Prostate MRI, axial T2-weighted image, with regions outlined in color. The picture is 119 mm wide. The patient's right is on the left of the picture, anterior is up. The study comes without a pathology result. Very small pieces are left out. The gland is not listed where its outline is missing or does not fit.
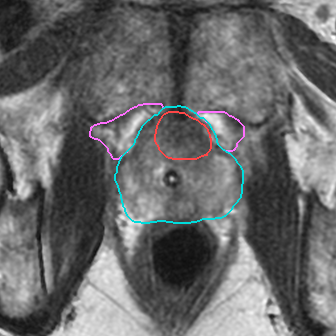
Outlined in magenta: the periprostatic fat. Cyan: the prostate gland. The red line outlines a lesion in the anterior gland on both sides of the midline.
The lesion is hypointense to the adjacent prostate tissue.